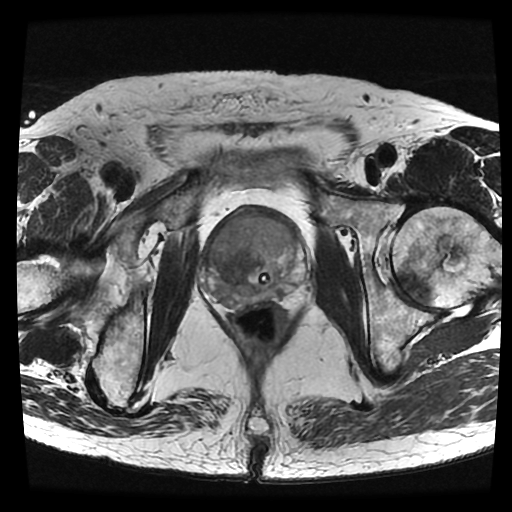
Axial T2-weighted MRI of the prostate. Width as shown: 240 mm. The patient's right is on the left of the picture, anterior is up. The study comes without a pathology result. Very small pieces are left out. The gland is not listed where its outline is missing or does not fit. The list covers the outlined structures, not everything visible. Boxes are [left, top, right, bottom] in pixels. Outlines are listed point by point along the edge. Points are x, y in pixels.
Findings: The slice passes through the prostate at the mid-gland. Prostate gland: box [200, 209, 304, 308]. The periprostatic fat is at outline 251,178 286,184 306,197 317,240 315,265 302,232 272,209 247,209 223,220 196,251 191,216 214,192 233,190. It lies anterior to and on both sides of the gland. Lesion 1 (left anterior gland): box [251, 225, 295, 256]. Size on this slice: 21 x 14 mm. Lesion 2 is in the right posterior gland, at outline 210,264 228,281 247,284 261,292 243,297 233,303 223,303 207,291 206,272. Size on this slice: 28 x 14 mm.